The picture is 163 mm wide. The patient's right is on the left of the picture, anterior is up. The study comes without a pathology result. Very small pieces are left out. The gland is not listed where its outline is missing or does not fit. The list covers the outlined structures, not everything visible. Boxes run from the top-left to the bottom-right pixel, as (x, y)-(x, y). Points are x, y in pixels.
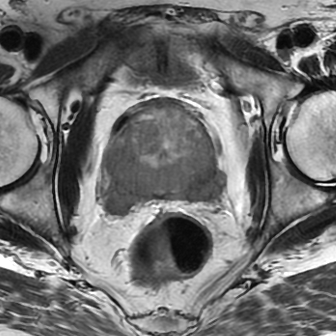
Prostate MRI, axial T2-weighted image. Level: mid-gland. Prostate: box (105, 103)-(221, 215). Position of the periprostatic adipose tissue: (216, 98). It lies anterior to and on both sides of the gland. Its area is about 1.0 times that of the gland on this slice. The lesion is in the gland on both sides of the midline, at box (111, 123)-(216, 210). It measures 57 x 42 mm. It takes up about 55% of the gland's cross-section. It is mildly hypointense to the adjacent prostate tissue. On this slice the prostate is 56 mm wide and 54 mm front to back.